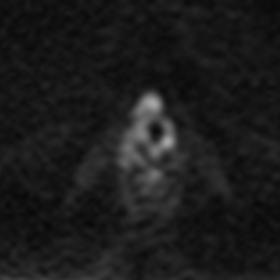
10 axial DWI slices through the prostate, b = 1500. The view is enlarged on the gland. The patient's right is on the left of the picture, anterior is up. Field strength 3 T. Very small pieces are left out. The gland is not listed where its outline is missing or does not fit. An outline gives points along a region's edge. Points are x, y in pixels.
Picture 1. Position of the prostate gland: outline 142,73 166,77 177,86 180,154 146,184 118,184 98,172 98,149 119,121 120,95. Lesion 1 lies in the right side of the gland, crossing the midline, in 2 parts on this slice: outline 132,123 143,123 155,131 155,139 142,148 151,159 146,173 121,173 112,166 113,145; outline 149,82 167,92 166,116 138,117 129,109 130,98.
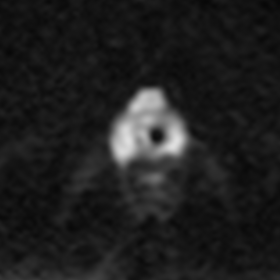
Picture 2. The prostate gland is at outline 132,80 168,80 184,92 184,105 198,120 198,154 191,165 139,170 130,177 109,175 98,154 98,124 106,105. Lesion 1 is in the gland on both sides of the midline, at outline 132,87 164,87 177,98 171,117 191,121 191,154 183,162 156,162 152,157 152,142 166,131 165,120 141,126 145,150 136,166 109,161 105,125 126,107.
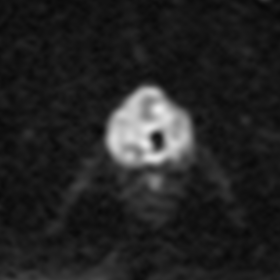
Picture 3. The prostate gland is at outline 132,79 168,79 199,106 203,154 186,173 121,181 99,166 94,120 113,91.
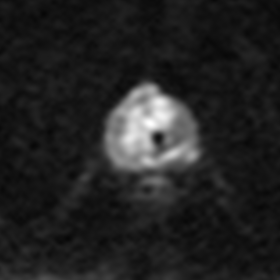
Picture 4. Prostate gland: outline 138,72 161,72 194,91 209,113 214,159 193,185 125,185 94,165 94,109. Lesion 2 lies in the right side of the gland, crossing the midline: outline 131,91 172,91 177,96 177,128 156,139 152,159 123,159 111,148 116,114.
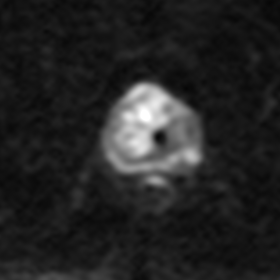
Picture 5. The prostate gland is at outline 128,73 158,73 205,102 216,124 216,154 212,169 193,184 114,184 95,162 91,124 102,99. Lesion 2 (right side of the gland, crossing the midline): outline 132,80 158,80 168,87 180,117 180,129 163,136 162,154 150,166 121,166 105,150 105,110.
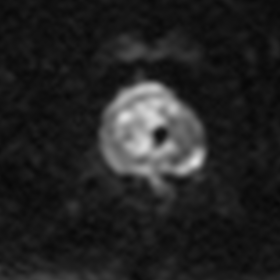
Picture 6. Position of the prostate gland: outline 135,73 183,73 191,81 220,132 220,175 215,180 166,195 116,195 92,177 80,146 80,117 106,84. Lesion 2 is in the gland on both sides of the midline, at outline 149,80 173,81 174,132 186,144 205,145 209,164 183,180 110,180 94,155 95,120 109,95.
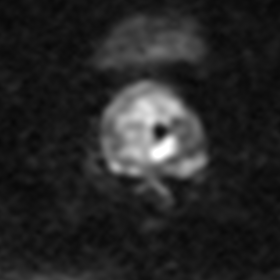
Picture 7. Prostate gland: outline 143,68 168,72 180,90 210,113 217,135 213,188 117,188 97,175 90,106 116,76. Lesion 2 is in the left posterior gland, crossing the midline, at outline 160,125 188,130 188,154 176,170 141,170 140,142.
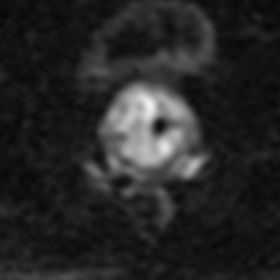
Picture 8. The prostate gland is at outline 139,69 169,73 189,87 209,113 209,147 186,173 165,180 128,180 105,172 84,151 88,102 107,80. Lesion 2 lies in the right side of the gland, crossing the midline: outline 128,79 155,80 164,99 158,128 185,142 180,170 132,174 114,167 94,144 97,106.
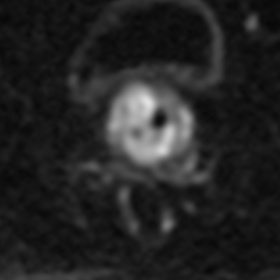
Picture 9. The prostate gland is at outline 128,68 161,68 193,87 207,102 206,147 155,178 113,170 86,146 87,99. Lesion 2 (right side of the gland, crossing the midline): outline 137,75 151,76 163,95 153,123 172,122 181,138 178,157 162,170 121,163 97,139 101,99.
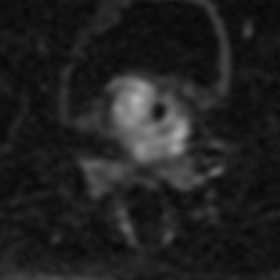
Picture 10. The prostate gland is at outline 121,69 154,69 198,99 206,124 201,158 157,170 116,168 98,129 94,84 103,73. Lesion 2 is in the right side of the gland, at outline 126,76 154,80 159,89 159,114 150,130 136,134 109,125 109,99.
The prostate has its largest area on picture 6. Lesion 1 is in the gland on both sides of the midline, on pictures 1 to 2, largest on picture 2. Lesion 2: right side of the gland, crossing the midline, outlined on pictures 4 to 10, largest on picture 6.